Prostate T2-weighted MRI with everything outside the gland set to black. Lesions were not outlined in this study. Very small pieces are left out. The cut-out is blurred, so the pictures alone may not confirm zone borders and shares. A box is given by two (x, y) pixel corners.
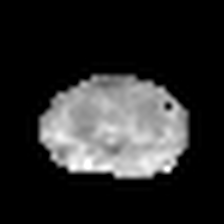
Picture 1. The central gland is at box (62, 75)-(170, 150).
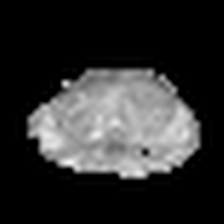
Picture 2. Position of the central gland: box (56, 69)-(177, 155).
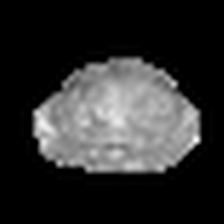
Picture 3. Position of the central gland: box (56, 58)-(183, 155).
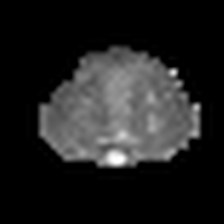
Picture 4. Central gland: box (62, 46)-(189, 150).
- About 65% of the outlined gland is central gland.